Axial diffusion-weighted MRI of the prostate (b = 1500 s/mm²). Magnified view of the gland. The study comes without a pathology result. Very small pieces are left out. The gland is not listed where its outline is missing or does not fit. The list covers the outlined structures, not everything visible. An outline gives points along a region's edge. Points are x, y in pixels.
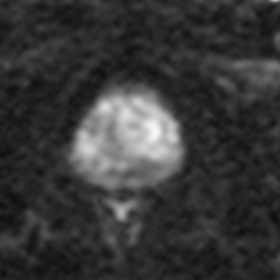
Position of the prostate gland: outline 118,81 151,86 169,97 187,122 188,172 161,193 102,190 70,171 69,143 84,105. This slice has no outlined lesion.